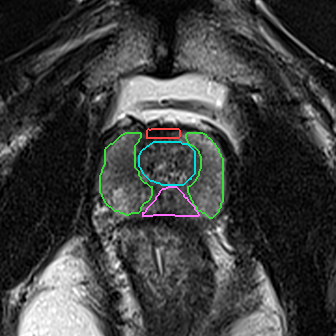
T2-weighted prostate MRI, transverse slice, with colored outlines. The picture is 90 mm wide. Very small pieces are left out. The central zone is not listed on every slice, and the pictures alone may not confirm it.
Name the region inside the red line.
The anterior fibromuscular stroma (AFMS).
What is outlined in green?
The peripheral zone.
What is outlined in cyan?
The transition zone.
The gland measures 34 mm transverse by 25 mm anteroposterior on this slice. The transition zone makes up about 25% of the gland's cross-section.